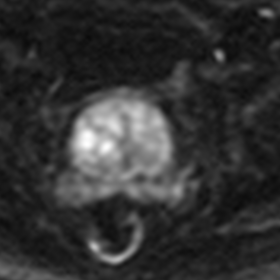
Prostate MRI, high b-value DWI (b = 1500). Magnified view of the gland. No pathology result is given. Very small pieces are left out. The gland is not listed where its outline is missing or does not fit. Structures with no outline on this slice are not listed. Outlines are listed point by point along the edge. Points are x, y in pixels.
- Prostate: outline (135, 90) (159, 97) (174, 119) (171, 165) (154, 182) (126, 188) (90, 188) (70, 178) (60, 158) (60, 133) (67, 113) (81, 99).
- The lesion lies in the right side of the gland: outline (90, 120) (120, 135) (125, 150) (117, 159) (91, 164) (73, 155) (69, 132). It is hyperintense to the adjacent prostate tissue.